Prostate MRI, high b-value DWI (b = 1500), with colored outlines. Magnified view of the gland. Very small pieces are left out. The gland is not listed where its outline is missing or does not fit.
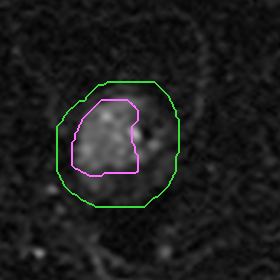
Outlined in green: the prostate gland. Magenta: a lesion in the right side of the gland, crossing the midline.
The lesion is markedly hyperintense to the adjacent prostate tissue.